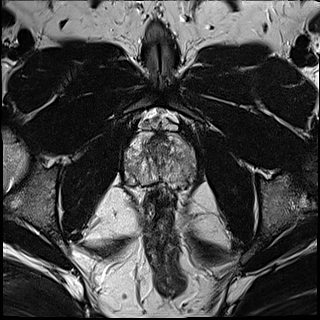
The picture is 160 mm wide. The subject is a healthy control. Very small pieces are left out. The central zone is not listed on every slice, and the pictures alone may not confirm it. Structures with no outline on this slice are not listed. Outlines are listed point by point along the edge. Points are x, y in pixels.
Axial T2-weighted MRI of the prostate. Peripheral zone (PZ): right part outline (144, 131) (153, 131) (153, 136) (142, 146) (142, 148) (146, 158) (160, 175) (158, 182) (152, 184) (142, 184) (125, 167) (126, 150) (138, 133); left part outline (168, 132) (180, 136) (194, 150) (195, 165) (189, 177) (182, 181) (166, 181) (162, 177) (163, 168) (174, 156) (174, 146). Position of the transition zone: outline (155, 139) (167, 139) (173, 144) (174, 157) (161, 171) (155, 170) (150, 160) (146, 159) (143, 148) (145, 142). Position of the anterior fibromuscular stroma: outline (159, 131) (167, 132) (168, 139) (158, 138) (150, 142) (153, 133). The gland measures 35 mm transverse by 27 mm anteroposterior on this slice. About 25% of the gland's area here is transition zone. The peripheral zone has higher T2 signal than the transition zone.